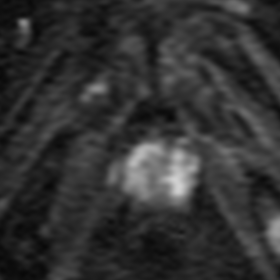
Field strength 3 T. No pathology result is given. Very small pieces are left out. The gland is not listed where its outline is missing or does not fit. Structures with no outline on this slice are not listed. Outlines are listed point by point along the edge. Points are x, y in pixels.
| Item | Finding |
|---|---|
| Study | Prostate MRI, high b-value DWI (b = 1500) |
| Prostate | outline 140,130 186,138 211,156 212,182 196,216 141,216 108,183 112,149 |
| Lesion | left side of the gland; outline 170,142 200,166 201,183 167,210 162,201 162,167; hyperintense to the adjacent tissue |